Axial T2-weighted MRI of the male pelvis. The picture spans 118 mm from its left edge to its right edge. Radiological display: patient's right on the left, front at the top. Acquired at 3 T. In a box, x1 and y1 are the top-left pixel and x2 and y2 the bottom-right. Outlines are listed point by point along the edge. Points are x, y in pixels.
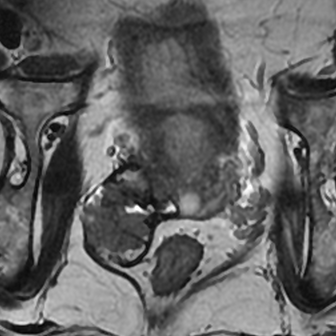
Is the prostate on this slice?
Yes.
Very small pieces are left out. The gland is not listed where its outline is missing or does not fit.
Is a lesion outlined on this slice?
Yes, one.
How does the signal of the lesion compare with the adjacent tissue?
Hypointense.
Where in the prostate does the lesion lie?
In the right side of the gland, crossing the midline.
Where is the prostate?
Outline 176,112 201,118 221,135 235,154 235,185 223,203 203,216 151,216 142,252 115,261 85,236 83,209 102,187 145,162 157,125.
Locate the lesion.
Outline 158,131 179,163 179,186 167,203 147,211 142,244 123,260 91,239 85,212 99,192 146,166.